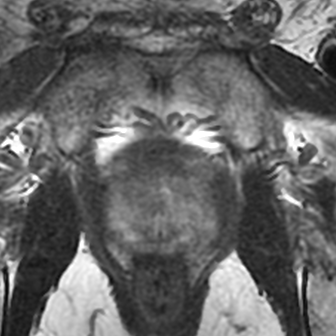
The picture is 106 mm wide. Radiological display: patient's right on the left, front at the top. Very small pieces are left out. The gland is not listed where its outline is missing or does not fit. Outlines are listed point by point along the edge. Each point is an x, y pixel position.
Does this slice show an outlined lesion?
Yes, one.
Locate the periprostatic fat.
Outline 130,91 157,97 184,94 207,102 226,130 227,152 217,157 154,136 130,144 99,171 91,155 92,130 102,113.
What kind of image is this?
Axial T2-weighted MRI of the prostate.
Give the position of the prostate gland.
Outline 154,135 212,154 233,178 230,225 204,251 144,256 120,247 105,228 102,181 109,159.
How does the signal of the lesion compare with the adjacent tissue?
Hypointense.
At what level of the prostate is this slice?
Mid-gland.
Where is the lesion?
Outline 152,140 162,140 181,149 187,164 178,173 171,175 140,175 128,169 125,164 127,151.